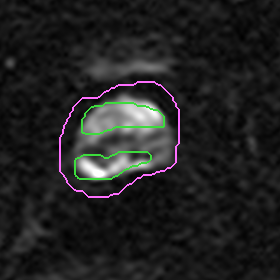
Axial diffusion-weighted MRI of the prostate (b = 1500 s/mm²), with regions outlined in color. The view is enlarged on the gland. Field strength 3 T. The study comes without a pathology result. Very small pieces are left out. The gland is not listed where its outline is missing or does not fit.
Outlines: Outlined in magenta: the prostate. Green: a lesion in the gland on both sides of the midline, in 2 parts on this slice.
The lesion is markedly hyperintense to the adjacent prostate tissue.